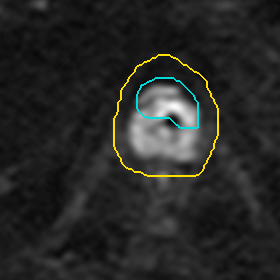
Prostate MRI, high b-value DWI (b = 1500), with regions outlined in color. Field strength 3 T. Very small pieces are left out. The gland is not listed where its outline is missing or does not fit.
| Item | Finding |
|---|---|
| Yellow | prostate gland |
| Cyan | a lesion in the anterior gland on both sides of the midline |
Relative to the tissue around it, the lesion is hyperintense.